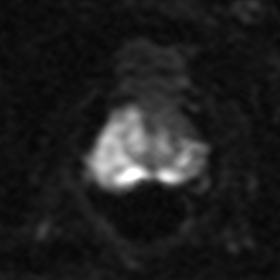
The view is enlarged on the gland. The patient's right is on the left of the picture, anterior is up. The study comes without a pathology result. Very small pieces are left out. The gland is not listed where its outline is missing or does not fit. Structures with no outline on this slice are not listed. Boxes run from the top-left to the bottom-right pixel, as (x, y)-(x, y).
- Axial diffusion-weighted MRI of the prostate (b = 1500 s/mm²).
- Prostate gland: box (86, 100)-(213, 202).
- The lesion (posterior gland on both sides of the midline): box (107, 158)-(189, 192). Relative to the tissue around it, it is hyperintense.